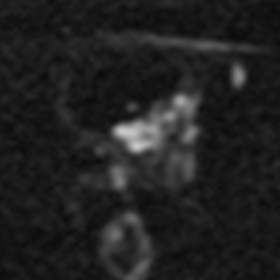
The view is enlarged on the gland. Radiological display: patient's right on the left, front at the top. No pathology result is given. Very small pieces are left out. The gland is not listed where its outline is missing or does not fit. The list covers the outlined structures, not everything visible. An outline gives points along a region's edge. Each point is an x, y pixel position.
{"study": "Axial diffusion-weighted MRI of the prostate (b = 1500 s/mm²)", "prostate gland": "outline (173, 80) (195, 80) (207, 90) (207, 176) (189, 194) (138, 194) (130, 201) (113, 201) (93, 182) (94, 164) (108, 150) (109, 123) (128, 114) (148, 114) (151, 100)", "lesion": "left side of the gland, crossing the midline; outline (173, 79) (195, 79) (208, 90) (212, 122) (194, 150) (208, 158) (208, 176) (189, 195) (156, 195) (155, 155) (137, 157) (140, 191) (130, 202) (113, 202) (92, 182) (96, 158) (121, 150) (108, 136) (108, 123) (128, 113) (148, 113) (150, 100); about 90% of the gland's cross-section"}